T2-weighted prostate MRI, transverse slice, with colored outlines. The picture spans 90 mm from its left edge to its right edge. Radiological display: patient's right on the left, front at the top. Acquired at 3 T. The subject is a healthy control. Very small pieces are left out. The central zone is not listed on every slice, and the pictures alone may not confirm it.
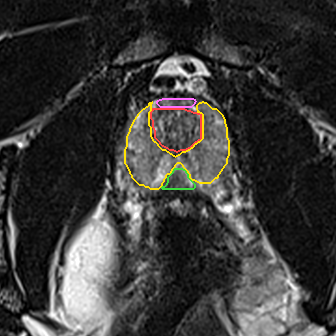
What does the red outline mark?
The transition zone.
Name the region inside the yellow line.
The peripheral zone (PZ).
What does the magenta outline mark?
The anterior fibromuscular stroma.
On this slice the prostate is 29 mm wide and 25 mm front to back. The peripheral zone has higher T2 signal than the transition zone.